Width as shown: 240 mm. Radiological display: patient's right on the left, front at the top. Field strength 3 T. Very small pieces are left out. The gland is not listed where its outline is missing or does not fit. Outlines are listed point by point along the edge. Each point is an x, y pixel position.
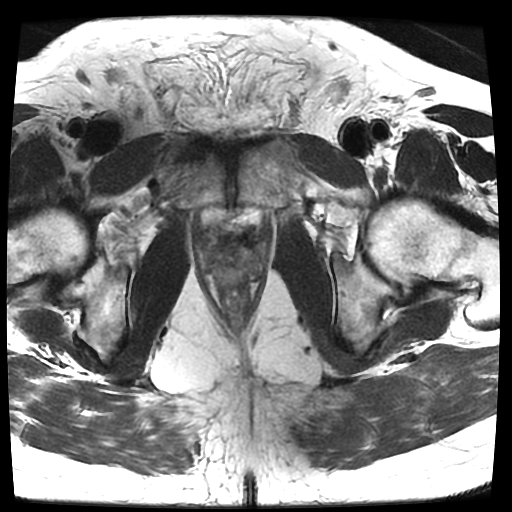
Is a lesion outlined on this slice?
Yes, one.
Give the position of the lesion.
Outline (239, 248) (250, 248) (260, 255) (260, 278) (240, 289) (221, 290) (214, 284) (211, 264) (217, 260) (233, 267) (235, 252).
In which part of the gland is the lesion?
In the gland on both sides of the midline.
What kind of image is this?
Axial T2W image from a prostate MRI.
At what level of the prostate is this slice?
Apex.
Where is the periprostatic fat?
Outline (238, 204) (255, 204) (267, 208) (269, 226) (222, 228) (205, 235) (199, 223) (202, 208) (206, 206) (226, 208).
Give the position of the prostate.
Outline (226, 230) (259, 232) (269, 245) (266, 283) (235, 297) (215, 294) (204, 276) (206, 250).